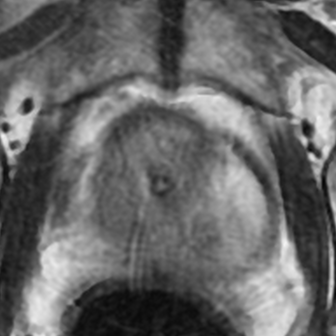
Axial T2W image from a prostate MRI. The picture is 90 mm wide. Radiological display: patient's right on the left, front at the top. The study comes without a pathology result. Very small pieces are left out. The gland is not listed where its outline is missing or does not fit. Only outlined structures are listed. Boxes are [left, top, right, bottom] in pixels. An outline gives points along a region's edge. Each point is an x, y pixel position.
Findings: Position of the prostate gland: box [84, 104, 283, 286]. Position of the periprostatic adipose tissue: outline 153,76 171,83 197,79 245,95 264,120 281,173 268,170 253,143 235,128 166,105 132,105 108,125 98,166 80,203 70,186 70,120 75,109 96,90. It is outlined anterior to and on both sides of the prostate. Fat-to-gland area ratio on this slice: about 0.3. The lesion is in the right side of the gland, at box [94, 170, 140, 237]. Size on this slice: 18 x 12 mm. On this slice the prostate is 53 mm wide and 49 mm front to back.